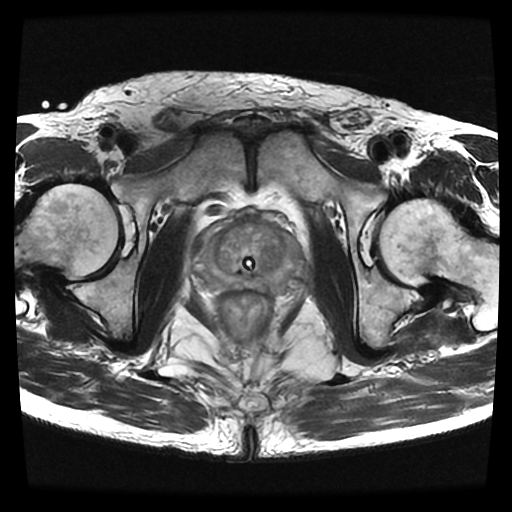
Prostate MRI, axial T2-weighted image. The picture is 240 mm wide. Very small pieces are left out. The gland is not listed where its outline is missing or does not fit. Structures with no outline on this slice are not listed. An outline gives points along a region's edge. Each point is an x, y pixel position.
Findings: This slice is at the mid-gland. Position of the prostate gland: outline (225, 214) (266, 216) (287, 228) (302, 245) (303, 277) (272, 292) (228, 293) (200, 283) (188, 266) (191, 237). Central gland: outline (233, 222) (260, 222) (276, 231) (290, 249) (283, 265) (245, 278) (226, 273) (216, 261) (216, 246). The periprostatic fat is at outline (223, 181) (236, 181) (251, 192) (257, 192) (272, 182) (282, 182) (296, 198) (308, 224) (310, 232) (308, 258) (302, 255) (301, 246) (295, 242) (286, 228) (265, 217) (226, 215) (192, 235) (182, 235) (188, 217) (200, 199) (212, 187). It is outlined anterior to and on both sides of the prostate. In the midline the fat in front of the gland is 12 mm thick. The lesion is in the left central gland, at outline (268, 244) (283, 250) (279, 262) (271, 271) (259, 267) (260, 252). It measures 13 x 10 mm. Relative to the tissue around it, it is mildly hypointense. The gland measures 54 mm transverse by 36 mm anteroposterior on this slice.